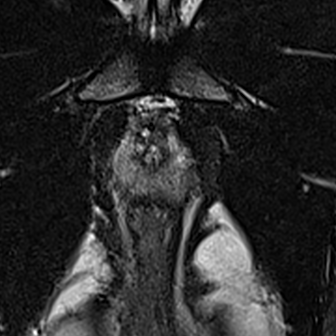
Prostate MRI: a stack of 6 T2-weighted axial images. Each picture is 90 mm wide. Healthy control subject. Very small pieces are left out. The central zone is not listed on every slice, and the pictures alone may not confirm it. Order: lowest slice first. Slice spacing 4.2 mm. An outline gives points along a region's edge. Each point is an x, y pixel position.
Picture 1. The peripheral zone is at outline 123,136 132,136 134,152 152,169 161,167 168,160 172,153 172,136 181,142 189,155 189,184 179,201 159,192 131,195 120,184 114,167 114,151.
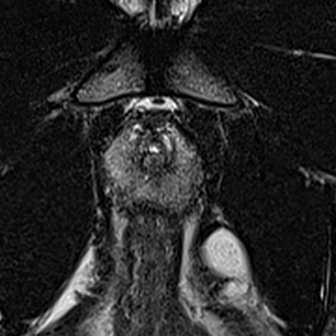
Picture 2. Position of the peripheral zone: outline 128,130 145,130 146,143 136,164 143,175 156,179 168,177 175,167 174,130 188,139 202,162 202,179 187,206 146,210 114,180 108,168 108,148.
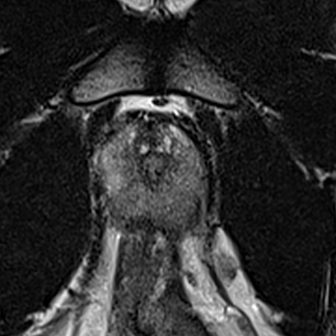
Picture 3. Peripheral zone: right part outline 127,125 143,127 131,154 131,170 151,196 151,206 130,220 108,204 99,178 99,160 109,139; left part outline 174,126 182,128 198,149 209,188 209,212 192,223 181,223 162,203 164,192 181,170 181,156 172,139.
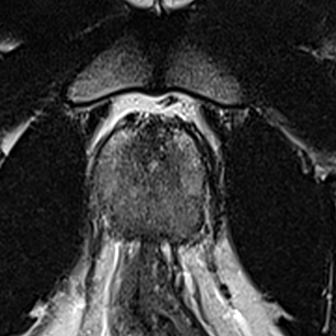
Picture 4. Peripheral zone: right part outline 122,131 135,135 123,149 116,170 122,182 150,205 147,216 127,234 105,212 93,183 97,157; left part outline 178,131 192,136 207,179 205,223 192,237 164,215 164,204 181,192 190,176 187,158 175,140.
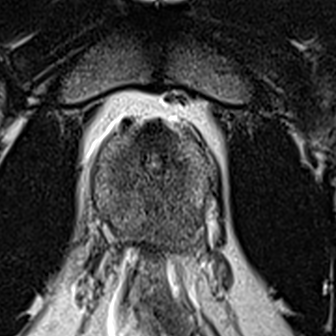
Picture 5. Peripheral zone: right part outline 120,132 134,132 134,145 121,163 121,185 142,211 140,221 122,232 101,216 95,198 95,163; left part outline 193,140 207,151 213,161 215,175 207,225 198,242 189,242 172,220 172,211 190,193 187,158 179,150 179,144.
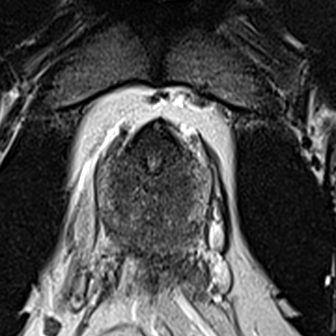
Picture 6. The peripheral zone lies on both sides: on the right at outline 118,145 123,153 119,166 118,196 133,220 131,235 112,229 97,208 97,170 101,160; on the left at outline 185,140 195,143 203,151 213,174 211,206 196,234 191,233 189,227 192,184 179,150 179,144.
{"gland": "32 x 34 mm (transverse x anteroposterior) on picture 5", "transition zone": "about 30% of the outlined gland"}